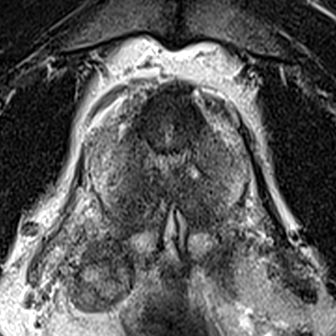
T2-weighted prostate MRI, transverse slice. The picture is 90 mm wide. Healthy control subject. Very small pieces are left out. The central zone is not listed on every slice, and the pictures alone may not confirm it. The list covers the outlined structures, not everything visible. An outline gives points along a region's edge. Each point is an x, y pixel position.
Peripheral zone (PZ): right part outline 121,98 137,98 139,106 132,115 130,167 118,198 107,207 96,185 96,152 115,101; left part outline 215,101 223,110 246,164 246,184 243,190 234,194 205,164 216,141 216,132 203,117 201,105. Position of the transition zone (TZ): outline 143,140 162,151 178,151 195,143 199,147 195,156 183,166 160,168 149,164 143,156. The central zone is at outline 164,172 200,172 223,183 232,196 214,215 192,215 177,202 167,202 149,223 116,218 134,186. On this slice the prostate is 40 mm wide and 34 mm front to back. About 10% of the gland's area here is transition zone.